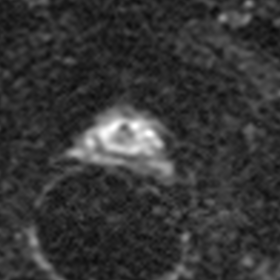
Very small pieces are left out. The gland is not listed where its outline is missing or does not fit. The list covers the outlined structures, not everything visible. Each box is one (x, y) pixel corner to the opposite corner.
DWI of the prostate at b = 1500 s/mm², axial slice. The prostate gland is at box (60, 94) to (198, 205). The lesion is in the left side of the gland, at box (135, 122) to (180, 191). It is hyperintense to the adjacent prostate tissue.